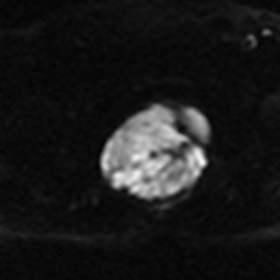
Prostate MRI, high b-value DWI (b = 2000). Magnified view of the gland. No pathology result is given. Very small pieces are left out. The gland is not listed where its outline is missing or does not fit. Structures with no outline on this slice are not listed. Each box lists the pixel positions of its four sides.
- Position of the prostate gland: box left=90, top=97, right=221, bottom=209.
- The lesion is in the gland on both sides of the midline, at box left=95, top=101, right=209, bottom=202. It takes up about 65% of the gland's cross-section.